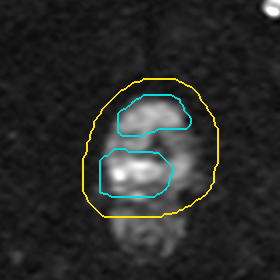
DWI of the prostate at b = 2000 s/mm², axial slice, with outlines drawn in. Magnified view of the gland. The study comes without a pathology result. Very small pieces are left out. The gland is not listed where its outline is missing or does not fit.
Outlines: Yellow: the prostate gland. Cyan: a lesion in the right side of the gland, crossing the midline, in 2 parts on this slice.
The lesion is markedly hyperintense to the adjacent prostate tissue.